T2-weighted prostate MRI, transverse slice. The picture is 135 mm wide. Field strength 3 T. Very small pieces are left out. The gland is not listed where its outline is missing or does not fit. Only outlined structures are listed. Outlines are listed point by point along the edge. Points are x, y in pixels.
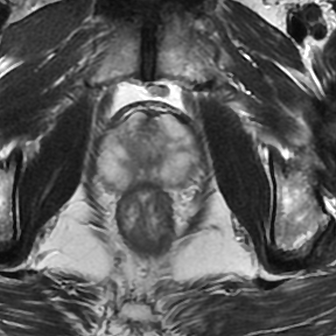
Prostate gland: outline (140, 103) (181, 113) (197, 134) (205, 164) (187, 187) (145, 185) (112, 194) (95, 184) (97, 142) (107, 127). The central gland is at outline (145, 114) (160, 118) (171, 130) (170, 161) (157, 176) (128, 175) (120, 165) (116, 137). The periprostatic adipose tissue is at outline (157, 76) (182, 79) (200, 91) (206, 123) (201, 137) (180, 114) (154, 104) (134, 106) (97, 136) (103, 90) (128, 77). It lies anterior to the gland. In the midline the fat in front of the gland is 10 mm thick. Its area is about 0.5 times that of the gland on this slice. The lesion lies in the right central gland, crossing the midline: outline (123, 134) (140, 135) (153, 140) (157, 149) (167, 152) (164, 166) (158, 171) (133, 171) (125, 168) (127, 148) (121, 140). It measures 21 x 15 mm. Relative to the tissue around it, it is hypointense. About 35% of the gland's area here is central gland.